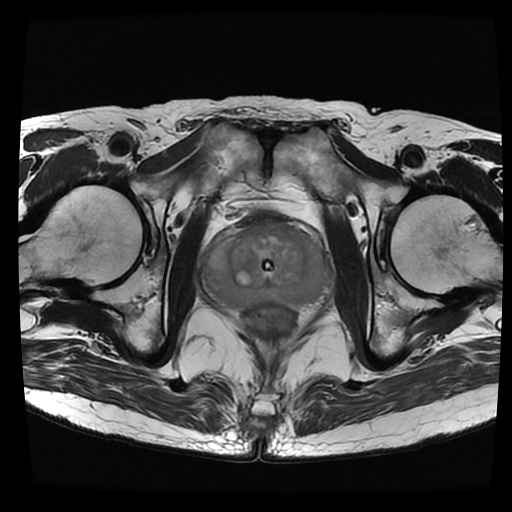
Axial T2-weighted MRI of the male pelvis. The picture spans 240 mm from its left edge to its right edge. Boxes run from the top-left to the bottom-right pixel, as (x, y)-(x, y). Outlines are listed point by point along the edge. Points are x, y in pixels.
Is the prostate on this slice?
Yes.
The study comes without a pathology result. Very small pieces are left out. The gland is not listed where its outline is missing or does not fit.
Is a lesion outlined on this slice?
No.
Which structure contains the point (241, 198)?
The periprostatic fat.
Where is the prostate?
Box (203, 220)-(324, 310).
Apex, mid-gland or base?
Mid-gland.
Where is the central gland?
Box (228, 225)-(304, 289).